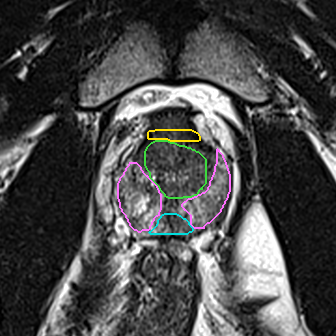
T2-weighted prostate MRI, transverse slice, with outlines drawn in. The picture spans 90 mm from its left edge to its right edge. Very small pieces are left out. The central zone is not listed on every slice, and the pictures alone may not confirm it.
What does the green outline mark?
The transition zone.
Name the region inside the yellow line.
The anterior fibromuscular stroma.
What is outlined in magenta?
The peripheral zone (PZ).
On this slice the prostate is 31 mm wide and 29 mm front to back. The peripheral zone is hyperintense to the transition zone.